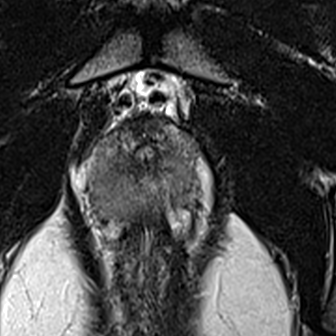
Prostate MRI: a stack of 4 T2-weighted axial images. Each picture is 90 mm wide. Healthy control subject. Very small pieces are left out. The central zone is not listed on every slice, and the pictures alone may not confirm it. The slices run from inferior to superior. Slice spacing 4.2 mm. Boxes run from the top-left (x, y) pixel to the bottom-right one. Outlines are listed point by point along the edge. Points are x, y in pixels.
Picture 1. Anterior fibromuscular stroma (AFMS): box (125, 118) to (162, 127).
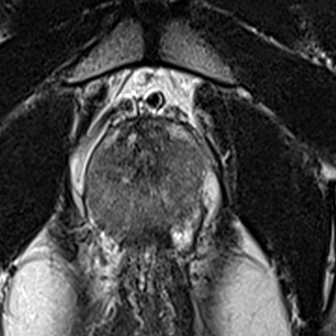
Picture 2. The anterior fibromuscular stroma (AFMS) is at box (125, 120) to (166, 135).
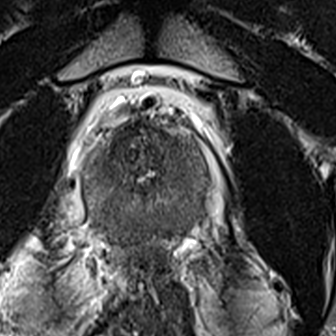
Picture 3. The anterior fibromuscular stroma (AFMS) is at box (114, 127) to (166, 142).
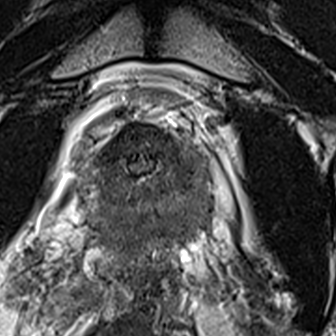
Picture 4. Anterior fibromuscular stroma (AFMS): outline 127,131 163,131 172,140 127,140 115,146 108,145 108,141.
Largest cross-section on picture 3: 32 x 30 mm (transverse x anteroposterior). The transition zone accounts for about 20% of the outlined gland volume.